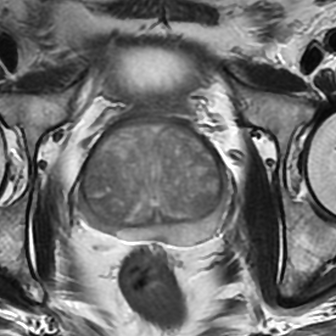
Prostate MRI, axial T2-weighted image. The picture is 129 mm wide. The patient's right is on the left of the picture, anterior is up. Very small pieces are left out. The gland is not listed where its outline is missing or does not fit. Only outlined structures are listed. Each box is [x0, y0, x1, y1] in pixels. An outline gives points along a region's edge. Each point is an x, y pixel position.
This slice is at the mid-gland. Prostate gland: box [76, 112, 237, 246]. Central gland: box [85, 122, 224, 224]. Periprostatic fat, in 2 parts: outline 91,79 100,79 122,110 91,145 80,165 71,198 75,221 68,229 57,211 52,172 78,97; outline 213,68 220,69 233,86 244,124 247,180 240,190 224,152 202,127 195,109 199,87 218,73. It is outlined on both sides of the prostate. No lesion is outlined on this slice. On this slice the prostate is 62 mm wide and 52 mm front to back.